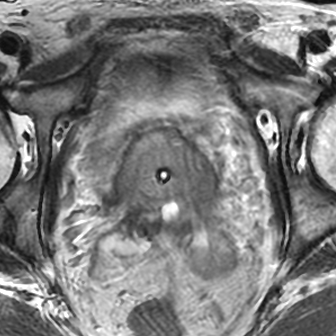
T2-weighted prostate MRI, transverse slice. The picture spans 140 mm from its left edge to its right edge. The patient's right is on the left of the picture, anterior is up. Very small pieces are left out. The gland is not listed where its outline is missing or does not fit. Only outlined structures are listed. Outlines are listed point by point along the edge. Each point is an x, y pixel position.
Prostate gland: outline (158, 119) (192, 132) (218, 161) (222, 181) (216, 207) (201, 230) (144, 246) (115, 229) (106, 188) (122, 146). Position of the central gland: outline (161, 128) (182, 134) (207, 162) (209, 175) (184, 197) (147, 201) (130, 191) (127, 162) (136, 144). Periprostatic fat, in 2 parts: outline (86, 123) (104, 142) (104, 209) (112, 227) (95, 242) (85, 274) (75, 277) (57, 237) (56, 201) (75, 140); outline (223, 93) (249, 114) (268, 169) (281, 217) (281, 251) (274, 263) (258, 260) (219, 212) (226, 168) (221, 153) (206, 139) (205, 126). It is outlined on both sides of the prostate. Its area is about 1.2 times that of the gland on this slice. The lesion is in the right posterior gland, at outline (136, 202) (166, 211) (167, 228) (157, 239) (138, 239) (128, 229) (126, 213). It measures 17 x 15 mm. Relative to the tissue around it, it is hypointense. On this slice the prostate is 47 mm wide and 52 mm front to back.